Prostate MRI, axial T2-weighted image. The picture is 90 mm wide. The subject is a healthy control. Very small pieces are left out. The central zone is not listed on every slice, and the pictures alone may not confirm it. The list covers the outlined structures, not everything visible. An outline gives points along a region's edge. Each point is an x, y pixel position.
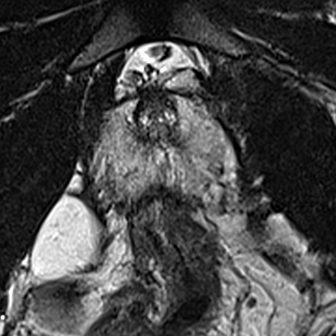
Peripheral zone: outline 174,95 203,105 220,127 226,139 222,185 207,200 165,191 135,207 120,207 103,173 101,129 107,112 140,101 138,136 147,142 176,142 179,108. Position of the anterior fibromuscular stroma (AFMS): outline 153,90 166,90 170,92 172,98 136,99 142,92 150,92.